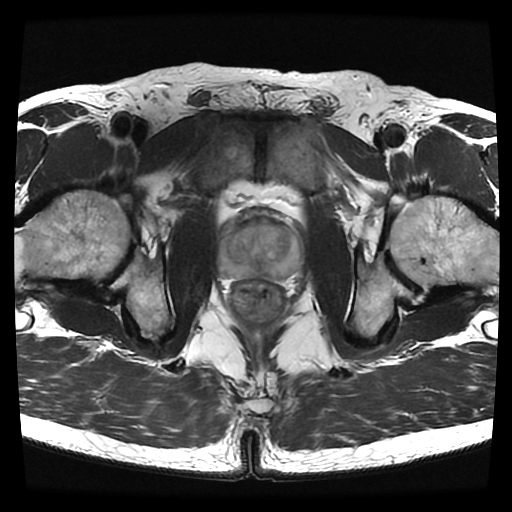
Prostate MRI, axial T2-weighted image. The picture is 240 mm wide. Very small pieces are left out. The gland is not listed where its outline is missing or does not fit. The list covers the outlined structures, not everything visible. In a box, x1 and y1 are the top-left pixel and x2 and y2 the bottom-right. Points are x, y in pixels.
{"level": "mid-gland", "prostate gland": "box x1=216 y1=207 x2=309 y2=282", "central gland": "(260, 242)", "periprostatic fat": "(237, 194); anterior to the gland", "lesion": "none outlined", "gland size": "44 x 35 mm (transverse x anteroposterior)"}